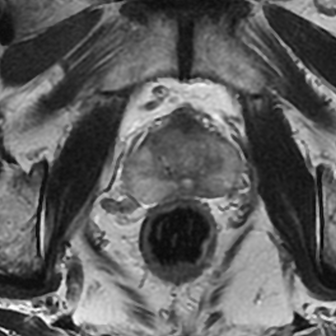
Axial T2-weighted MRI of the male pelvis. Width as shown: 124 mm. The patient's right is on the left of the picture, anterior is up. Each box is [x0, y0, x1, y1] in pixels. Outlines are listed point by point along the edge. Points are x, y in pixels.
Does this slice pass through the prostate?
Yes.
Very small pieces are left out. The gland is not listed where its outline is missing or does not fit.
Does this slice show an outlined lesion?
Yes, one.
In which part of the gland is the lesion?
In the anterior gland on both sides of the midline.
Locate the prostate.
Outline 180,109 200,117 236,151 236,187 223,197 134,206 120,191 118,167 149,126.
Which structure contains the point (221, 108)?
The periprostatic fat.
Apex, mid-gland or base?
Mid-gland.
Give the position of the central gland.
Outline 191,131 216,135 226,151 224,170 205,180 158,179 148,149.
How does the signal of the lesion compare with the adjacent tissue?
Hypointense.